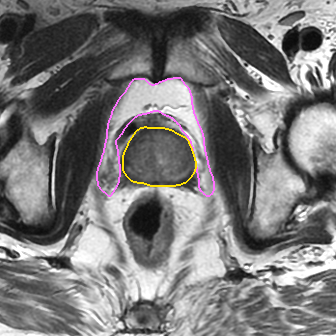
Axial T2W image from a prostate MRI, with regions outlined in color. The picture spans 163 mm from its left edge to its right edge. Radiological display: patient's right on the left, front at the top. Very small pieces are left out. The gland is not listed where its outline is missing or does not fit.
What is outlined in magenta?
The periprostatic fat.
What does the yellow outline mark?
The prostate gland.
Level: mid-gland. The gland measures 35 mm transverse by 28 mm anteroposterior on this slice.